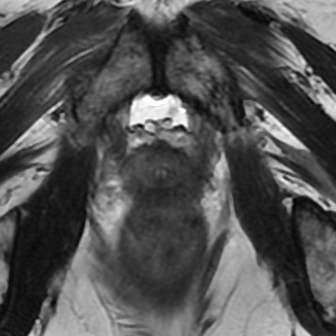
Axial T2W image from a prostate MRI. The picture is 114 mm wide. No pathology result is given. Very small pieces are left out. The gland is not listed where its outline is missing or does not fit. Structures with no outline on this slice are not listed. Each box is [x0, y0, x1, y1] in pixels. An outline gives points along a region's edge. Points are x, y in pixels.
This slice is at the apex. The prostate is at box [120, 127, 204, 198]. The periprostatic adipose tissue is at outline 142,91 157,99 180,93 190,127 129,127 127,109. It lies anterior to the gland. In the midline the fat in front of the gland is 10 mm thick. This slice has no outlined lesion. On this slice the prostate is 29 mm wide and 24 mm front to back.